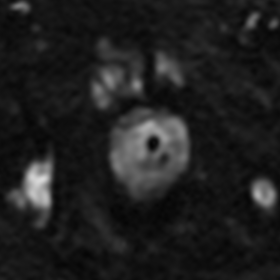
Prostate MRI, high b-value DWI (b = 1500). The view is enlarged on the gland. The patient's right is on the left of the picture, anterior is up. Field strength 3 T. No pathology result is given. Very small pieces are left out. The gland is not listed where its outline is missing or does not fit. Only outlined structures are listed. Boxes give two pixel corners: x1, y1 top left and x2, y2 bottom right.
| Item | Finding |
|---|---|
| Prostate gland | box x1=108 y1=102 x2=197 y2=195 |
| Lesion | none outlined |